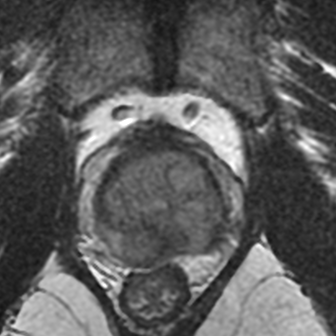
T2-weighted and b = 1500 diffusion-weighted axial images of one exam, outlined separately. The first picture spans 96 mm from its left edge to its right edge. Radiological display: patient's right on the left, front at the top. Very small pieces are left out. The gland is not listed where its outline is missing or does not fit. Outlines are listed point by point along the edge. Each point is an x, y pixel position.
T2: lesion at outline 188,153 205,158 223,183 220,234 197,255 125,260 124,241 156,225 168,204 165,170.
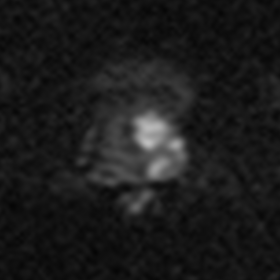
DWI: lesion at outline 134,107 159,108 185,141 185,165 169,181 147,181 134,164 127,147 127,112.
The lesion outlined on T2 is in the left side of the gland, crossing the midline and measures 36 x 22 mm. The lesion outlined on DWI is in the left side of the gland, crossing the midline. It is markedly hyperintense on DWI.